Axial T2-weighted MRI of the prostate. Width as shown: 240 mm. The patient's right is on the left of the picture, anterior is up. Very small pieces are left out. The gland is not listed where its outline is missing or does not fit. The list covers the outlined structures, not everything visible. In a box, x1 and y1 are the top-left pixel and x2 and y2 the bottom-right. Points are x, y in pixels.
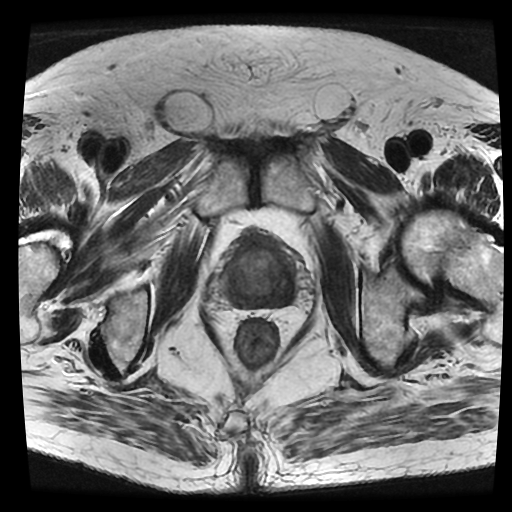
- Prostate gland: box x1=204 y1=227 x2=314 y2=317.
- Periprostatic adipose tissue: (295, 226). It lies anterior to and on both sides of the gland. Anterior midline fat thickness: 11 mm.
- The lesion lies in the prostate region, across the midline: box x1=224 y1=256 x2=298 y2=314. It measures 36 x 26 mm. It occupies about 35% of the gland on this slice. It is hypointense to the adjacent prostate tissue.